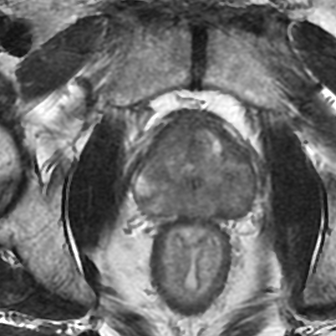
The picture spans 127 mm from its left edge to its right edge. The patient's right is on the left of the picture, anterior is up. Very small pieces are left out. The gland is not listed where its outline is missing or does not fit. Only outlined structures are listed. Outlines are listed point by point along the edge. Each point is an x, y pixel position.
Findings: Prostate MRI, axial T2-weighted image. Position of the prostate: outline (181, 108) (214, 112) (249, 144) (257, 198) (243, 218) (179, 220) (151, 216) (135, 204) (133, 180) (143, 152) (162, 119). Position of the periprostatic fat: outline (168, 89) (220, 89) (239, 98) (263, 137) (264, 156) (222, 118) (205, 110) (182, 109) (162, 120) (144, 155) (122, 176) (123, 137) (131, 118) (147, 100). It is outlined anterior to and on both sides of the prostate, more on the right. Anterior midline fat thickness: 7 mm. The lesion (left posterior gland, crossing the midline): outline (231, 153) (249, 154) (253, 164) (253, 202) (244, 212) (230, 216) (197, 216) (158, 212) (147, 207) (151, 197) (182, 194) (194, 189). It measures 43 x 22 mm. It occupies about 35% of the gland on this slice. The gland measures 46 mm transverse by 41 mm anteroposterior on this slice.